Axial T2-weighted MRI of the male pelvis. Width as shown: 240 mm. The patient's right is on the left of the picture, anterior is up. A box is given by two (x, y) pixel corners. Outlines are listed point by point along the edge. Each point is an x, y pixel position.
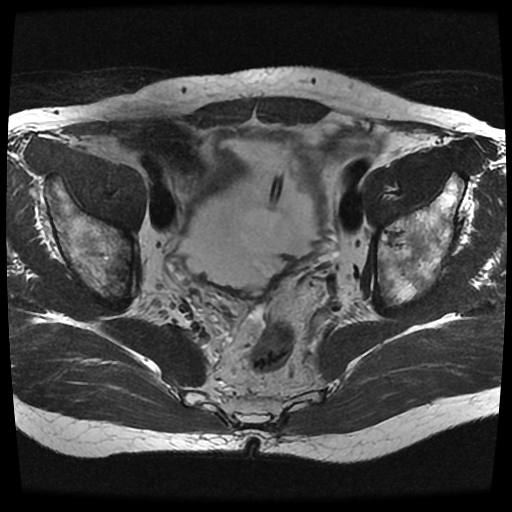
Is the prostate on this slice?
The prostate is not on this slice. The slice is superior to the prostate base.